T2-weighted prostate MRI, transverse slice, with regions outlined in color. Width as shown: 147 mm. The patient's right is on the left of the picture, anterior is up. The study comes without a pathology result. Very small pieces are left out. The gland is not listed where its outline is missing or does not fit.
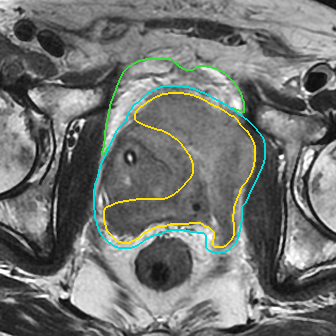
Outlines: The green line outlines the periprostatic fat. The cyan line outlines the prostate. The yellow line outlines a lesion in the left side of the gland, crossing the midline.
On this slice the prostate is 74 mm wide and 72 mm front to back.